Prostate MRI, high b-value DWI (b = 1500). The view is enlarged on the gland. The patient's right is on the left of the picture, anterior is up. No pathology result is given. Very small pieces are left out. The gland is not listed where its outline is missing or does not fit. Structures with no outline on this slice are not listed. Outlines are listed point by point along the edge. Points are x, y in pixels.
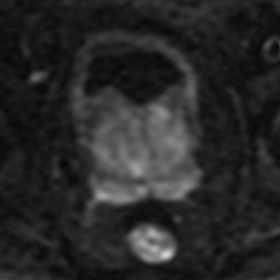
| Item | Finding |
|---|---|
| Prostate | outline 113,97 167,100 196,116 208,135 208,180 195,193 158,206 122,206 96,194 87,126 93,113 |
| Lesion | none outlined |